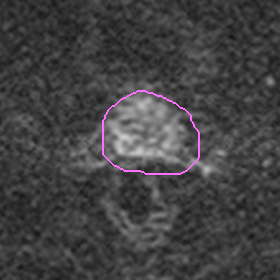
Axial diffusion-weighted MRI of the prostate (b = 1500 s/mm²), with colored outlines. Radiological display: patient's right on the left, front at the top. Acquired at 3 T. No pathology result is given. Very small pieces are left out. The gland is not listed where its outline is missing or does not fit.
Outlines: The magenta line outlines the prostate gland.